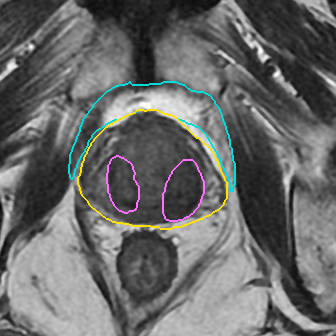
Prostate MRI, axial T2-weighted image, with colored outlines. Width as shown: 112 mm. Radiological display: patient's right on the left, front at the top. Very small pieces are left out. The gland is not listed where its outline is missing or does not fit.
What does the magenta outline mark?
A lesion in the posterior gland on both sides of the midline, in 2 parts on this slice.
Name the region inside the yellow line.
The prostate gland.
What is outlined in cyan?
The periprostatic adipose tissue.
The slice passes through the prostate at the mid-gland. The lesion is hypointense to the adjacent prostate tissue. The gland measures 49 mm transverse by 39 mm anteroposterior on this slice.